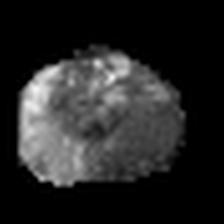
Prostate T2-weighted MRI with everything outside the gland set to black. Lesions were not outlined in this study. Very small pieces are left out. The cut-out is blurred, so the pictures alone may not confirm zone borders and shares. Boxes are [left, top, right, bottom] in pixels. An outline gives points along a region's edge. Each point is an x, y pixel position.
Picture 1. Position of the peripheral zone (PZ): box [18, 65, 185, 187].
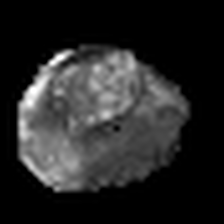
Picture 2. The peripheral zone (PZ) is at outline 56,50 66,50 68,58 59,63 49,83 48,102 54,118 69,131 117,130 139,108 145,80 141,62 174,81 190,103 175,159 128,186 93,192 45,186 19,160 18,104 39,67.
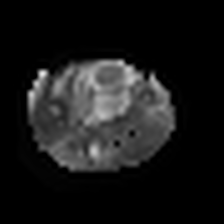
Picture 3. Position of the peripheral zone (PZ): outline 40,71 48,72 44,98 48,102 49,118 71,140 83,146 116,146 135,133 154,108 150,98 152,72 170,93 175,108 175,128 169,140 148,161 138,166 122,167 117,171 71,171 39,149 28,121 28,95.
Summary: The central gland accounts for about 40% of the outlined gland volume. The peripheral zone accounts for about 60% of the outlined gland volume.